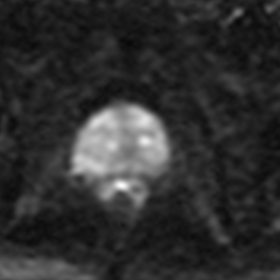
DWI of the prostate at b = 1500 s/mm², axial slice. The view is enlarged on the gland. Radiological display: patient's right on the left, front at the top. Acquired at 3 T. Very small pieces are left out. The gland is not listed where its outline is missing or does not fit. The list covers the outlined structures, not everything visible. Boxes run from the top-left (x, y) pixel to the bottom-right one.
The prostate is at box (63, 96) to (175, 182). This slice has no outlined lesion.